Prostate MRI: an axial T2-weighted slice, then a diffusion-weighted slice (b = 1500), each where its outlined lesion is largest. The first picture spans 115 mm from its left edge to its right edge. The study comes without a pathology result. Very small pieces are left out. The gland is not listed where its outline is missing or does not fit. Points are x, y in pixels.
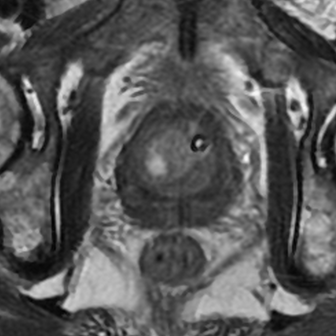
T2: lesion at (208, 205).
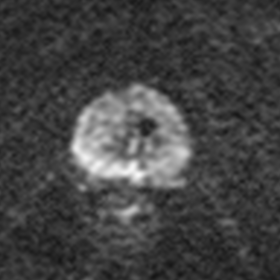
DWI: lesion at (168, 162).
The lesion outlined on T2 is in the left posterior gland and measures 19 x 12 mm. The lesion outlined on DWI is in the left posterior gland.